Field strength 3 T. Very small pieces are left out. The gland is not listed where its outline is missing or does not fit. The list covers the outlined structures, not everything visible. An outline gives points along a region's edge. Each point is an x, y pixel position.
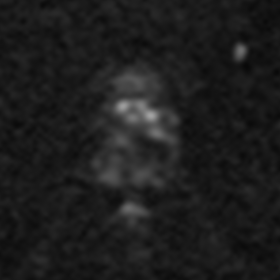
{"study": "Axial diffusion-weighted MRI of the prostate (b = 1500 s/mm²)", "prostate": "outline 141,72 165,85 187,107 196,131 192,175 168,201 102,201 82,173 82,131 98,92", "lesion": "anterior gland on both sides of the midline; outline 133,88 150,89 165,104 165,124 160,129 133,130 113,121 109,113 113,97; markedly hyperintense to the adjacent tissue"}